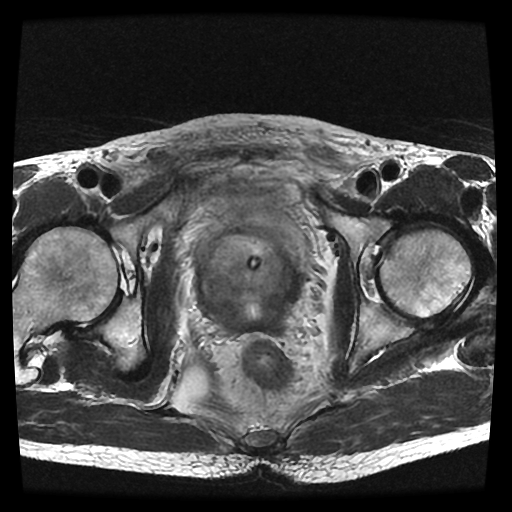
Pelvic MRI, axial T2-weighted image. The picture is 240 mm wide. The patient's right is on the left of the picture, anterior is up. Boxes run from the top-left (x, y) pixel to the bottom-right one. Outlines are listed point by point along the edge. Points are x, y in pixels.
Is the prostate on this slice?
Yes.
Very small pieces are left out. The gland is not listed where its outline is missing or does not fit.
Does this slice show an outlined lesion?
No.
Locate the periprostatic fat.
Outline 202,204 213,204 218,216 199,238 192,259 194,301 213,333 188,345 181,339 176,320 176,243 181,225; box (292, 205) to (337, 335).
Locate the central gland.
Box (207, 234) to (283, 303).
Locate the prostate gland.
Box (194, 219) to (303, 338).